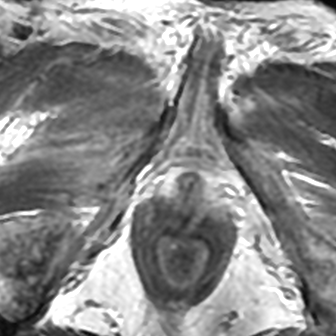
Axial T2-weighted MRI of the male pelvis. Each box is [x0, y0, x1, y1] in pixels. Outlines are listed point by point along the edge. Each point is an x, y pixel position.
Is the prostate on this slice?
No. The slice is inferior to the prostate apex.